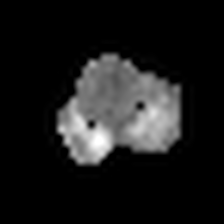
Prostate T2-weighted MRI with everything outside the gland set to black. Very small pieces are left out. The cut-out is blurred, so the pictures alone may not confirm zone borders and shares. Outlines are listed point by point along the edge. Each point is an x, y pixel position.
Picture 1. Peripheral zone: outline 147,72 180,87 179,139 165,152 134,152 119,146 98,164 77,163 58,131 59,110 74,99 90,126 116,127 143,106 140,74.
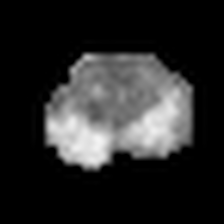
Picture 2. Peripheral zone: outline 171,73 192,87 191,145 165,158 117,153 110,164 91,171 66,164 46,144 45,109 60,84 86,115 140,115 168,87.
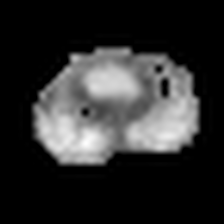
Picture 3. Peripheral zone: outline 157,54 192,74 199,129 191,145 177,152 116,153 98,165 66,165 34,138 33,107 61,74 71,100 87,115 146,115 168,93 151,57.
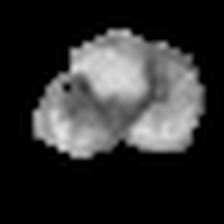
Picture 4. The peripheral zone is at outline 155,42 191,55 205,88 205,112 184,152 141,152 122,142 110,152 73,158 34,138 33,113 60,73 69,75 65,87 78,114 98,121 140,115 162,86.
The prostate has its largest area on picture 4. About 40% of the outlined gland is central gland.